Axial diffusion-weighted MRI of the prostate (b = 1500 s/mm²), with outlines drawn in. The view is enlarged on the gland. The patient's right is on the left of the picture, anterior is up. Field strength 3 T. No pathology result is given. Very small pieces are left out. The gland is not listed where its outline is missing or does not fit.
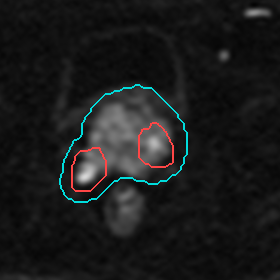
The cyan line outlines the prostate. Red: a lesion in the right posterior gland and a lesion in the left side of the gland.